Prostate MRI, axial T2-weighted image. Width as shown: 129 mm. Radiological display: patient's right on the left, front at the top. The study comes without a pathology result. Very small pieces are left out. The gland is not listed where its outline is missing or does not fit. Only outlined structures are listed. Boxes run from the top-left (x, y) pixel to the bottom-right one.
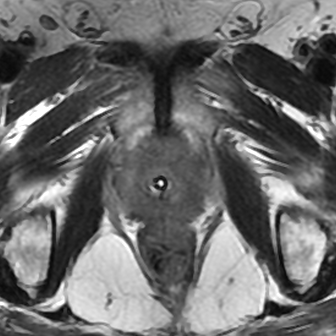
The prostate gland is at box (114, 127) to (216, 232). The lesion is in the gland on both sides of the midline, in 2 parts on this slice, at box (125, 180) to (205, 223); box (143, 134) to (204, 179). It occupies about 50% of the gland on this slice. Relative to the tissue around it, it is mildly hypointense.